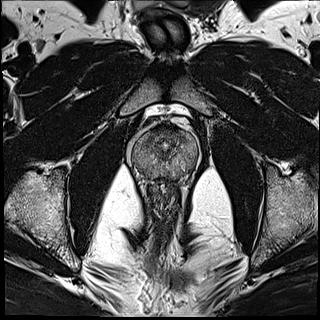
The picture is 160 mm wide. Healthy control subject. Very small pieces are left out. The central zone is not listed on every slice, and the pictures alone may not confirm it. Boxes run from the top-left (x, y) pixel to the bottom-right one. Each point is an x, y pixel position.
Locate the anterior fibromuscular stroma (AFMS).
Box (151, 125) to (179, 132).
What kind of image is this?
Axial T2W image from a prostate MRI.
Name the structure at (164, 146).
The transition zone (TZ).
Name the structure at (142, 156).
The peripheral zone (PZ).